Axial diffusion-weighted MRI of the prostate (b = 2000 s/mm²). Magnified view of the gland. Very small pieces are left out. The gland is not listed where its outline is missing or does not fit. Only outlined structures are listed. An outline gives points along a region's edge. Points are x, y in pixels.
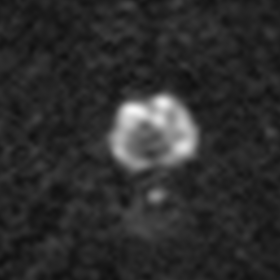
Position of the prostate: outline (123, 80) (180, 84) (200, 99) (214, 139) (198, 173) (120, 178) (99, 167) (94, 126) (112, 87). The lesion lies in the gland on both sides of the midline: outline (135, 88) (172, 89) (191, 103) (196, 149) (189, 160) (167, 160) (154, 134) (112, 119) (112, 100). It occupies about 40% of the gland on this slice. It is markedly hyperintense to the adjacent prostate tissue.